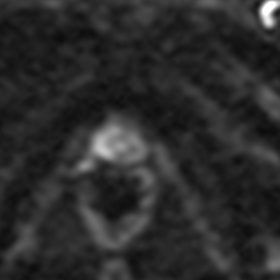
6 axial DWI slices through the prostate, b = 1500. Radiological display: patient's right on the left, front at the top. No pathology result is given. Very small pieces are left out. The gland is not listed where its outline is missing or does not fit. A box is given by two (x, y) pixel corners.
Picture 1. Prostate gland: box (80, 104)-(160, 180).
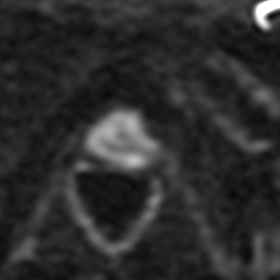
Picture 2. Position of the prostate gland: box (72, 92)-(188, 200). The lesion lies in the left side of the gland, crossing the midline: box (112, 124)-(168, 184).
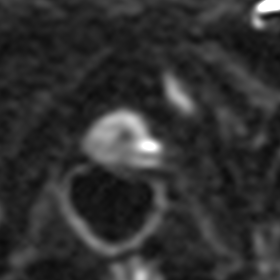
Picture 3. Position of the prostate gland: box (68, 96)-(192, 204). The lesion lies in the left side of the gland, crossing the midline: box (120, 124)-(172, 184).
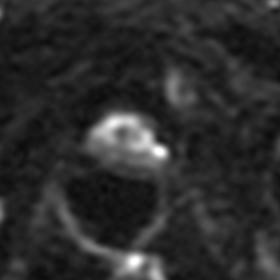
Picture 4. Prostate gland: box (68, 100)-(200, 196). The lesion is in the left side of the gland, at box (128, 120)-(180, 180).
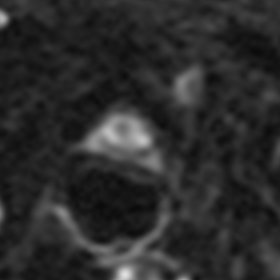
Picture 5. Position of the prostate gland: box (80, 96)-(184, 196). The lesion is in the left side of the gland, at box (124, 124)-(168, 180).
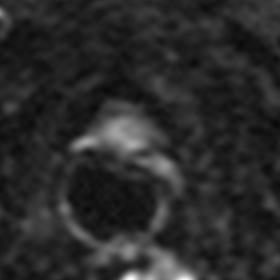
Picture 6. The prostate gland is at box (92, 93)-(208, 204). The lesion is in the prostate region, mostly left of the midline, at box (136, 140)-(188, 188).
{"lesion": "left side of the gland, crossing the midline; pictures 2 to 6; markedly hyperintense to the adjacent tissue on picture 3"}